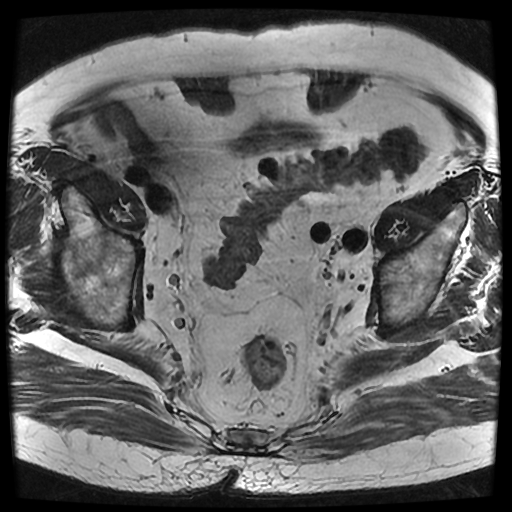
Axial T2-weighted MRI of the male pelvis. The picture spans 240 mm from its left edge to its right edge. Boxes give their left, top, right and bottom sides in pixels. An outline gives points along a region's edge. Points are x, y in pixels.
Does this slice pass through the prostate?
This slice does not pass through the prostate. The slice is superior to the prostate base.